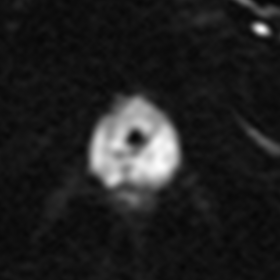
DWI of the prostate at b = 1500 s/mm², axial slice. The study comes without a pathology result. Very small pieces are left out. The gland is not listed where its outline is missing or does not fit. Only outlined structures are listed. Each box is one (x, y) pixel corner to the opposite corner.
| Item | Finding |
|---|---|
| Prostate | box (92, 93) to (185, 190) |
| Lesion | left side of the gland; box (135, 121) to (178, 179); hyperintense to the adjacent tissue |